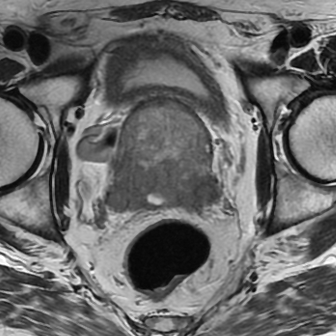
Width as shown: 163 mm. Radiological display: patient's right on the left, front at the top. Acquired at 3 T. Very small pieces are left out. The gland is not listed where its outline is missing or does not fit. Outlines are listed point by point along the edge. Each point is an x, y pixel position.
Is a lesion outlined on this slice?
Yes, one.
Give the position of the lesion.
Outline 125,154 146,165 173,159 191,167 212,188 213,200 202,211 180,204 115,208 117,168.
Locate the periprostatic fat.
Outline 97,91 105,92 109,100 116,102 133,96 133,109 123,125 110,163 104,197 104,205 108,210 133,213 133,217 95,252 80,259 66,249 61,234 62,214 67,204 66,154 71,142 65,111 81,107; outline 225,97 242,106 255,105 262,121 255,171 256,217 243,258 234,256 237,223 214,178 210,137 197,113 197,107 208,108 227,130.
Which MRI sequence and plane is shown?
T2-weighted prostate MRI, transverse slice.
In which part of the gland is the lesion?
In the prostate region, across the midline.
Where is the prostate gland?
Outline 148,99 174,99 203,126 213,156 211,170 220,189 218,201 204,216 178,208 123,213 107,207 125,125.
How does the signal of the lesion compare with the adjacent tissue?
Mildly hypointense.